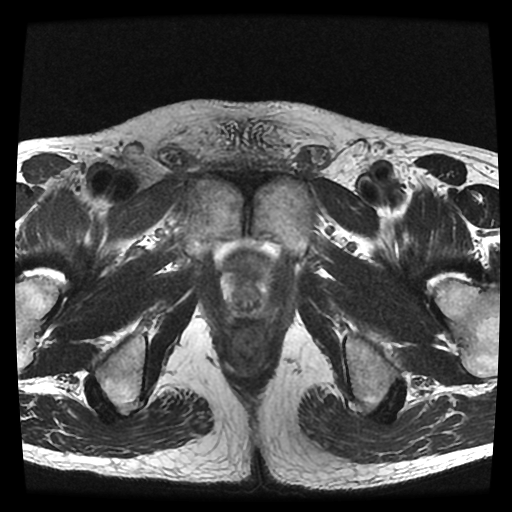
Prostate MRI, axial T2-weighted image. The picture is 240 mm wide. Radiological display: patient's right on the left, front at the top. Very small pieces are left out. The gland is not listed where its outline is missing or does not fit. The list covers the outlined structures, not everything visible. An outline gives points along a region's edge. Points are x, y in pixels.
Prostate gland: outline 246,253 273,261 275,284 267,310 241,322 225,309 218,277 229,257. Periprostatic fat: outline 236,238 278,242 282,245 283,256 280,260 273,260 259,251 241,249 235,251 221,268 215,269 212,263 213,251. It lies anterior to the gland. In the midline the fat in front of the gland is 5 mm thick. The lesion is in the anterior gland on both sides of the midline, at outline 245,256 261,258 261,270 254,275 235,275 227,270 230,262. Size on this slice: 17 x 9 mm.